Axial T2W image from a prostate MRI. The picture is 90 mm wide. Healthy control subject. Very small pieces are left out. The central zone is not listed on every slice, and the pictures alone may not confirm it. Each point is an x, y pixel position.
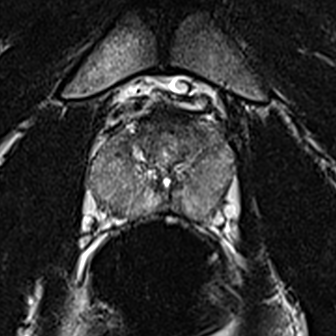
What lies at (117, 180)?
The peripheral zone (PZ).
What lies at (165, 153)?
The transition zone.
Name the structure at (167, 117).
The anterior fibromuscular stroma (AFMS).